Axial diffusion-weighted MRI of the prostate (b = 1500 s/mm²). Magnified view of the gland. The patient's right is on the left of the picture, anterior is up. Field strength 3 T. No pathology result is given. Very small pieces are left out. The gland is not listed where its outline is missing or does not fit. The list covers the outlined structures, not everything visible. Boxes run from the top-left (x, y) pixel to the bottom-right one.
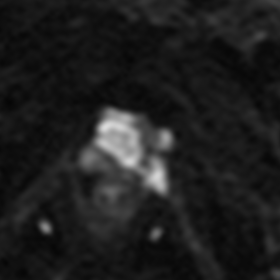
- Position of the prostate gland: box (62, 94) to (182, 207).
- The lesion lies in the left side of the gland, crossing the midline: box (93, 101) to (172, 189). It occupies about 55% of the gland on this slice.